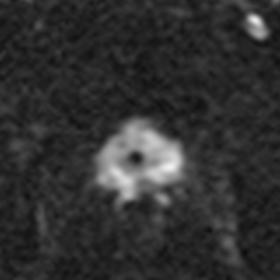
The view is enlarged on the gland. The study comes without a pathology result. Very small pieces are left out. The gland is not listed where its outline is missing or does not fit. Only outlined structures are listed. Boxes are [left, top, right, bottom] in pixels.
{"study": "Prostate MRI, high b-value DWI (b = 1500)", "prostate gland": "box [90, 106, 195, 208]", "lesion": "none outlined"}